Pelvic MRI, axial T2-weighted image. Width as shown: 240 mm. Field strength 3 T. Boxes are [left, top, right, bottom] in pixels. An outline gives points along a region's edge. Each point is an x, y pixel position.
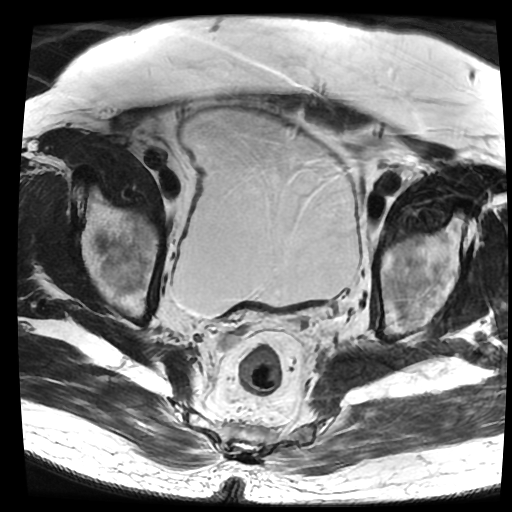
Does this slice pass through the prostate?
This slice does not pass through the prostate. The slice is superior to the prostate base.